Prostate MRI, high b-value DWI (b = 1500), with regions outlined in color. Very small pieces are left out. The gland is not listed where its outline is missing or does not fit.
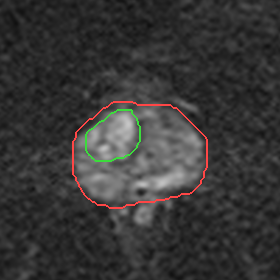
Outlined in red: the prostate gland. Outlined in green: a lesion in the right anterior gland.
The lesion is hyperintense to the adjacent prostate tissue.